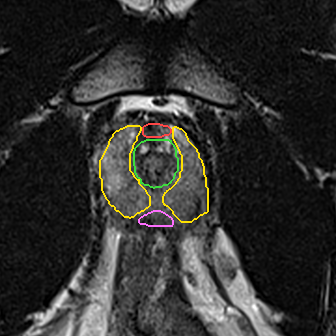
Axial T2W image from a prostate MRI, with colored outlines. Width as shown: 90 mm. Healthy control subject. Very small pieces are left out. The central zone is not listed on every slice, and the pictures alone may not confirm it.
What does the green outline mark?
The transition zone (TZ).
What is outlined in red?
The anterior fibromuscular stroma (AFMS).
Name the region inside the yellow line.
The peripheral zone.
About 25% of the gland's area here is transition zone.